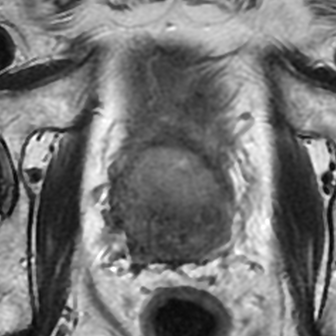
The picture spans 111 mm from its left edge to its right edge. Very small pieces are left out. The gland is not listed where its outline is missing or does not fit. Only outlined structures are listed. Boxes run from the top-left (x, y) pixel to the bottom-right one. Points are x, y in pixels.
Axial T2-weighted MRI of the prostate. Position of the prostate: box (116, 139) to (235, 266). The periprostatic adipose tissue appears in 2 pieces: (107, 133); (252, 183). It lies on both sides of the gland. The lesion is in the prostate region, mostly left of the midline, at box (145, 202) to (230, 259). Size on this slice: 29 x 18 mm. It occupies about 30% of the gland on this slice. It is mildly hypointense to the adjacent prostate tissue. On this slice the prostate is 39 mm wide and 42 mm front to back.